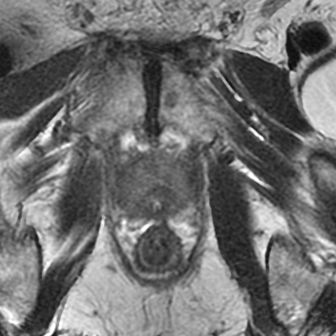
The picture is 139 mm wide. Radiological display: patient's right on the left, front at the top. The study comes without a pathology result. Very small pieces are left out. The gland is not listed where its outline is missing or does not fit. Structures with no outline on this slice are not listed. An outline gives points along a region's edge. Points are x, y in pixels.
- Axial T2-weighted MRI of the prostate.
- Prostate gland: outline (163, 148) (197, 166) (205, 187) (200, 218) (111, 219) (104, 188) (114, 164) (133, 150).
- The periprostatic adipose tissue is at outline (168, 125) (179, 127) (190, 138) (191, 149) (189, 151) (179, 152) (165, 149) (124, 151) (118, 147) (118, 136) (125, 129) (146, 129) (151, 135) (155, 136). It is outlined anterior to the prostate. In the midline the fat in front of the gland is 6 mm thick.
- The lesion is in the right side of the gland, at outline (141, 155) (148, 156) (152, 160) (152, 168) (142, 180) (131, 187) (127, 209) (118, 210) (115, 184) (117, 173) (124, 164). It measures 25 x 12 mm. It is mildly hypointense to the adjacent prostate tissue.